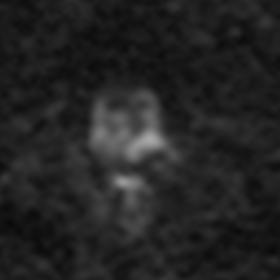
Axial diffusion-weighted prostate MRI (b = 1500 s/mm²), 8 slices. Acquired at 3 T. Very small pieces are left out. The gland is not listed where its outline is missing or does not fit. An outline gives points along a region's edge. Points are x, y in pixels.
Picture 1. The prostate is at outline 109,70 138,70 177,96 177,139 152,177 108,177 79,157 83,96. Lesion 1 is in the left posterior gland, crossing the midline, at outline 129,124 158,130 158,153 153,158 125,159 116,154 115,130.
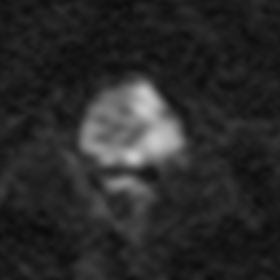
Picture 2. The prostate is at outline 133,61 176,71 194,103 194,148 165,177 97,172 75,136 83,90. Lesion 1 is in the left side of the gland, at outline 141,71 158,81 185,124 184,140 160,163 128,161 128,143 141,129 128,104 128,78.
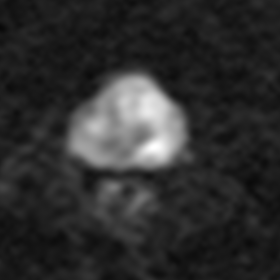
Picture 3. Prostate: outline 122,70 170,75 194,103 199,164 183,181 104,177 78,164 66,148 66,104. Lesion 1 (left side of the gland): outline 141,83 174,92 185,107 185,149 165,177 139,177 127,161 140,133 139,122 129,120 127,108.
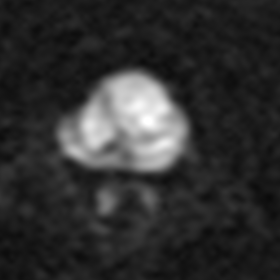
Picture 4. Prostate: outline 112,66 152,66 189,99 199,118 199,151 183,177 99,177 57,148 62,112 90,76. Lesion 1 is in the gland on both sides of the midline, at outline 121,74 153,75 172,99 181,148 170,168 129,164 120,122 116,123 110,156 84,150 79,104 95,92 108,95.
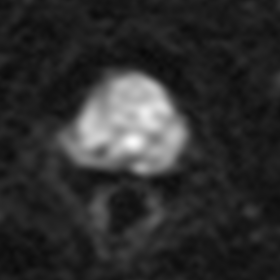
Picture 5. Position of the prostate: outline 124,62 162,63 193,94 193,148 183,171 102,172 63,149 58,117 76,90 94,72. Lesion 1 is in the gland on both sides of the midline, at outline 121,75 144,76 161,85 167,95 162,127 139,130 149,138 150,154 135,167 98,158 80,148 80,117 86,111 100,111 125,127 131,125 127,108 115,100 115,78.
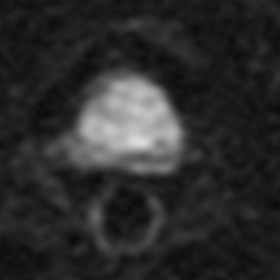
Picture 6. Prostate: outline 104,57 134,57 180,93 186,119 168,154 147,164 117,164 71,136 75,85. Lesion 1 lies in the gland on both sides of the midline: outline 118,71 138,71 158,86 158,109 133,113 154,134 154,148 148,154 105,150 76,135 75,120 82,102 117,110 131,108 106,95 106,82.
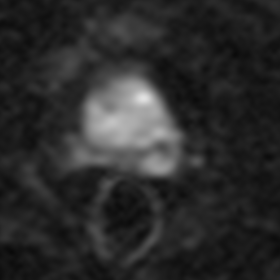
Picture 7. Prostate: outline 95,66 130,66 161,79 177,100 172,135 127,160 85,155 70,135 70,108. Lesion 1 lies in the gland on both sides of the midline, in 2 parts on this slice: outline 86,101 105,103 106,112 120,126 117,142 89,139 83,129; outline 130,80 149,81 154,108 143,119 128,113 128,82.
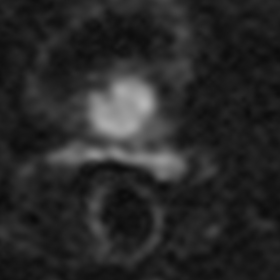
Picture 8. Position of the prostate: outline 127,70 159,77 164,129 180,134 198,164 192,185 173,199 152,199 140,187 134,147 96,151 83,138 79,99. Lesion 1 is in the right anterior gland, crossing the midline, at outline 127,70 159,76 163,123 126,146 96,151 79,126 79,99. Lesion 2 lies in the left posterior gland: outline 168,131 180,133 199,173 185,193 152,199 136,179 136,160 143,146.
Lesion 1 is in the gland on both sides of the midline, on pictures 1 to 8, largest on picture 4. Lesion 2: left posterior gland, outlined on picture 8.